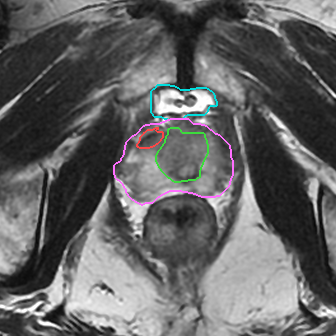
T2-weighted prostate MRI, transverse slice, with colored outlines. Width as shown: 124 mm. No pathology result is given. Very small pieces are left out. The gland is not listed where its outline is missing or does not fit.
Outlines: Green: the central gland. Cyan: the periprostatic adipose tissue. The magenta line outlines the prostate gland. Outlined in red: a lesion in the right anterior gland.
The lesion is mildly hypointense to the adjacent prostate tissue. The gland measures 43 mm transverse by 31 mm anteroposterior on this slice.